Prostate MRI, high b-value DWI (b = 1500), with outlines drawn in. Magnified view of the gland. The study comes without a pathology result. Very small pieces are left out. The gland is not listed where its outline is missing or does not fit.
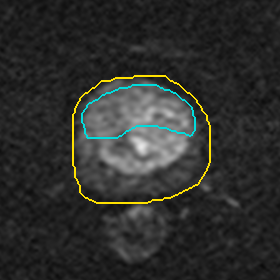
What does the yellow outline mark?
The prostate.
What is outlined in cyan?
A lesion in the anterior gland on both sides of the midline.
Relative to the tissue around it, the lesion is hyperintense.